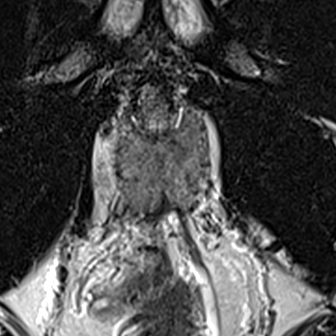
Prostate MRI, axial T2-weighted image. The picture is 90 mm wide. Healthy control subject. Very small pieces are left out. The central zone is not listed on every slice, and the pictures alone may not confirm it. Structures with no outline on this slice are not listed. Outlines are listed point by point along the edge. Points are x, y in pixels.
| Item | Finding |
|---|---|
| Peripheral zone (PZ) | outline 194,116 212,148 210,190 193,209 165,199 142,213 117,183 124,133 163,141 |